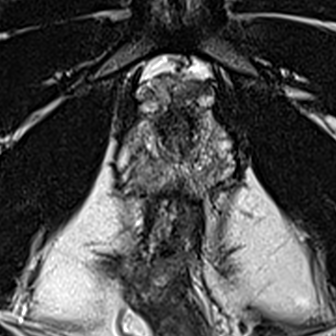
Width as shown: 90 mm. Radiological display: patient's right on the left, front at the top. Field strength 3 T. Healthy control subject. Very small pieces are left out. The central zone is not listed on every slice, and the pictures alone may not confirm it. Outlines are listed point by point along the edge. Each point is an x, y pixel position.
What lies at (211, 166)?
The peripheral zone.
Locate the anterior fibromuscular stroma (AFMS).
Outline 173,114 188,115 197,119 197,122 162,121 161,118.
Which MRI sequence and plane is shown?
Axial T2-weighted MRI of the prostate.